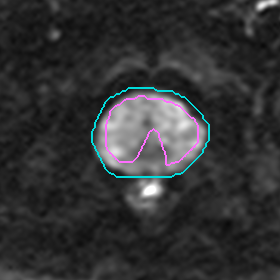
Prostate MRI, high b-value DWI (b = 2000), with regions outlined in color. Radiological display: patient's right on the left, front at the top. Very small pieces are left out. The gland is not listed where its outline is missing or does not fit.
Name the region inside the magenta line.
A lesion in the gland on both sides of the midline.
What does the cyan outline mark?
The prostate.